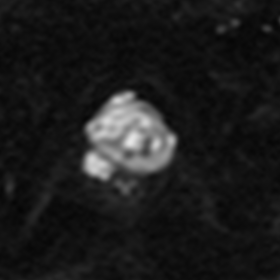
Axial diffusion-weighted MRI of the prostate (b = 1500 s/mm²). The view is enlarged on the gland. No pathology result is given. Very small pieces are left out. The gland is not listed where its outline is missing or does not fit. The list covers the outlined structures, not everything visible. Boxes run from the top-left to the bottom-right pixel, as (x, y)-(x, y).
Findings: Position of the prostate gland: box (68, 70)-(183, 198). The lesion is in the right side of the gland, crossing the midline, in 2 parts on this slice, at box (77, 143)-(122, 189); box (86, 83)-(141, 143). It takes up about 40% of the gland's cross-section. Relative to the tissue around it, it is hyperintense.